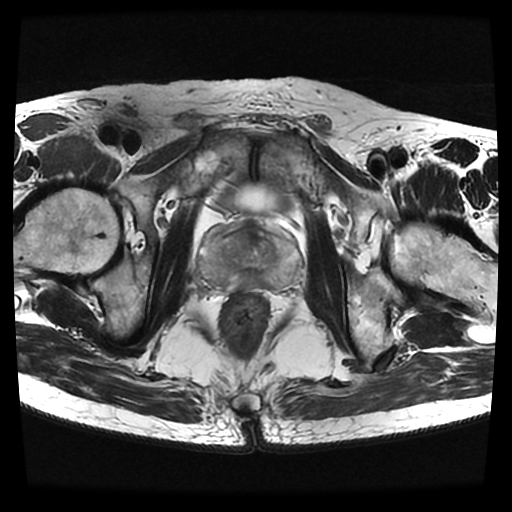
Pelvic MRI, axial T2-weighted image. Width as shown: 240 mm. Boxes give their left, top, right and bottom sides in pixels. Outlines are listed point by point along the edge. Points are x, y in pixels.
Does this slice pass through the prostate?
Yes.
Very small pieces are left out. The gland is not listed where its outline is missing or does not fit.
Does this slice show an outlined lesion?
Yes, two separate areas.
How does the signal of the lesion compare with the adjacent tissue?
Mildly hypointense.
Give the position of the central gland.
Box left=217, top=229, right=276, bottom=275.
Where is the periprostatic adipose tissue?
Outline (204, 206) (221, 211) (221, 219) (208, 229) (197, 252) (193, 266) (190, 272) (185, 274) (183, 261) (195, 214); outline (295, 207) (300, 207) (305, 213) (311, 233) (311, 262) (306, 278) (303, 278) (305, 263) (297, 241) (283, 225) (277, 223) (278, 216) (287, 215).
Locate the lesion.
Box left=223, top=233, right=249, bottom=257; box left=256, top=237, right=272, bottom=264.
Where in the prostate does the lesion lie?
In the anterior central gland on both sides of the midline, in 2 parts on this slice.
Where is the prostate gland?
Box left=198, top=217, right=303, bottom=291.